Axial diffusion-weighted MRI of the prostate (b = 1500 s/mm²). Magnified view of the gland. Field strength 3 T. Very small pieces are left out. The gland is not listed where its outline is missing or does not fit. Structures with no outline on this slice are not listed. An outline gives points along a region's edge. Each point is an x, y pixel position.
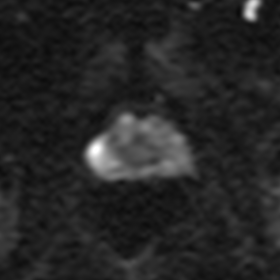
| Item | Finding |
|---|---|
| Prostate | outline (115, 112) (155, 112) (172, 120) (196, 152) (195, 172) (144, 188) (112, 188) (88, 180) (78, 147) (94, 124) |
| Lesion | right side of the gland; outline (106, 125) (112, 128) (113, 136) (127, 162) (127, 168) (120, 173) (95, 172) (83, 157) (87, 139); hyperintense to the adjacent tissue |